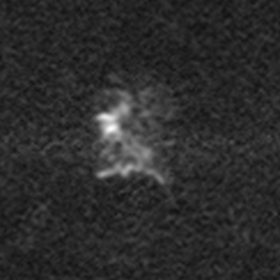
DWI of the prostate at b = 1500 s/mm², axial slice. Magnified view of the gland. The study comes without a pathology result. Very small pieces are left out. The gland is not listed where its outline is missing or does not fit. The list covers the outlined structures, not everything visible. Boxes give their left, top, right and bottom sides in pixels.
Position of the prostate gland: box left=85, top=85, right=188, bottom=181. The lesion is in the right side of the gland, at box left=96, top=94, right=140, bottom=154. It is markedly hyperintense to the adjacent prostate tissue.